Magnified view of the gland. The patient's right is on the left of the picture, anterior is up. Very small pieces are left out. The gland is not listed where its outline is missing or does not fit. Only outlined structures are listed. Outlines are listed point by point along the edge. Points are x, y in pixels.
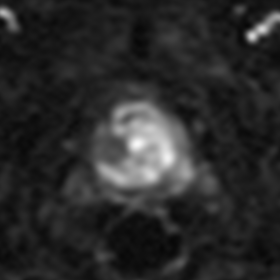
Prostate MRI, high b-value DWI (b = 1500). The prostate is at outline (126, 83) (159, 84) (200, 122) (212, 171) (199, 198) (166, 211) (132, 211) (102, 202) (80, 184) (70, 165) (79, 126) (95, 103). No lesion is outlined on this slice.